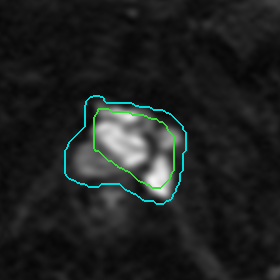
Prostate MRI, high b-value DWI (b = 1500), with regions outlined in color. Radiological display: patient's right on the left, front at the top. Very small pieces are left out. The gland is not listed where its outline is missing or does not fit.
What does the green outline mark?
A lesion in the gland on both sides of the midline.
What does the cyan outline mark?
The prostate.